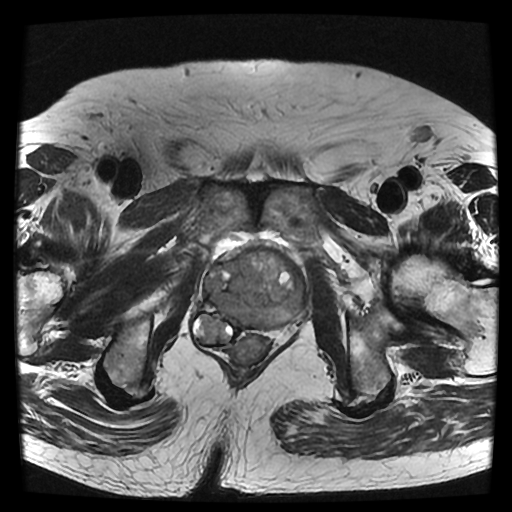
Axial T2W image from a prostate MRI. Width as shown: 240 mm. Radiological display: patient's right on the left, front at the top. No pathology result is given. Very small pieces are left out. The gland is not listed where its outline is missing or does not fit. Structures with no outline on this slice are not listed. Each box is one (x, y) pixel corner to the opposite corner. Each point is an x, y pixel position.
- The slice passes through the prostate at the mid-gland.
- The prostate gland is at box (193, 240) to (307, 346).
- Periprostatic adipose tissue: (292, 248). It is outlined anterior to the prostate, on both sides of the midline, more on the left.
- The lesion lies in the right side of the gland, crossing the midline: box (195, 254) to (269, 344). It measures 46 x 32 mm. It occupies about 50% of the gland on this slice. It is mildly hypointense to the adjacent prostate tissue.
- On this slice the prostate is 53 mm wide and 50 mm front to back.